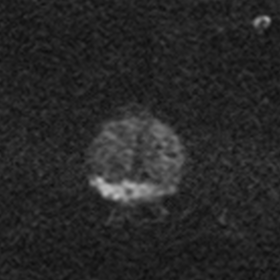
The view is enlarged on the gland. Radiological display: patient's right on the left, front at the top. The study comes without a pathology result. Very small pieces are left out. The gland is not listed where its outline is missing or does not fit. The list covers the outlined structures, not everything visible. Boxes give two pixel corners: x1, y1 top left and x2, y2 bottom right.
{"study": "Prostate MRI, high b-value DWI (b = 1500)", "prostate": "box x1=80 y1=109 x2=198 y2=213", "lesion": "posterior gland on both sides of the midline; box x1=90 y1=172 x2=181 y2=202; markedly hyperintense to the adjacent tissue"}